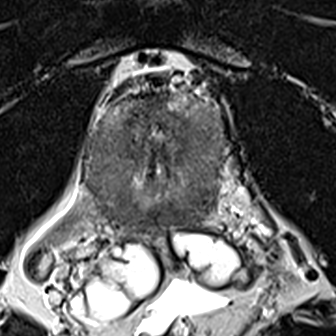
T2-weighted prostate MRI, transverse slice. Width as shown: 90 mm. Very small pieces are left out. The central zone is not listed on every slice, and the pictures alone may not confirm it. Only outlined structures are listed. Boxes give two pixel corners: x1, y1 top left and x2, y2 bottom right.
- Peripheral zone (PZ): right part box x1=90 y1=98 x2=147 y2=221; left part box x1=172 y1=96 x2=222 y2=217.
- Position of the transition zone (TZ): box x1=123 y1=111 x2=192 y2=159.
- Position of the anterior fibromuscular stroma: box x1=135 y1=92 x2=170 y2=109.
- On this slice the prostate is 35 mm wide and 37 mm front to back.
- About 20% of the gland's area here is transition zone.